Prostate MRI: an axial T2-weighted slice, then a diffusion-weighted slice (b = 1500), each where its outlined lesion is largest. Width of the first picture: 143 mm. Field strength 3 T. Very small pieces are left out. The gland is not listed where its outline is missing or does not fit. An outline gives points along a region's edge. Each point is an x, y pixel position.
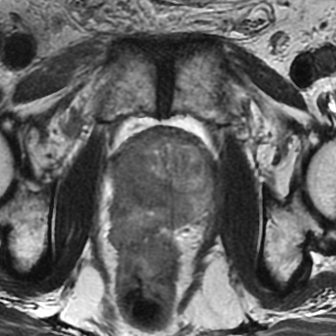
T2: lesion at outline 125,151 131,151 152,178 183,197 189,204 189,214 180,223 156,228 118,247 112,210 118,196 116,175.
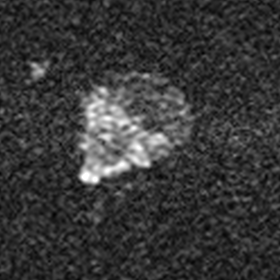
DWI: lesion at outline 108,87 129,100 132,112 149,129 172,136 175,144 168,156 129,174 112,174 95,186 88,186 78,175 82,171 80,101.
The lesion outlined on T2 is in the right side of the gland, crossing the midline and measures 41 x 33 mm. The lesion outlined on DWI is in the right side of the gland, crossing the midline. Signal: mildly hypointense on T2, markedly hyperintense on DWI.